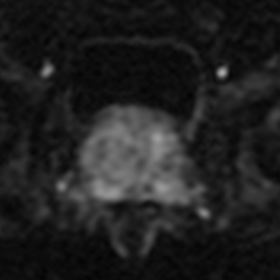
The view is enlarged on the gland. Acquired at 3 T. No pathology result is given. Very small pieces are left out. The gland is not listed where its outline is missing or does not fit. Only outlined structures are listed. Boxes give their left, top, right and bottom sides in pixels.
{"study": "DWI of the prostate at b = 1500 s/mm², axial slice", "prostate": "box left=79, top=101, right=210, bottom=206", "lesion": "none outlined"}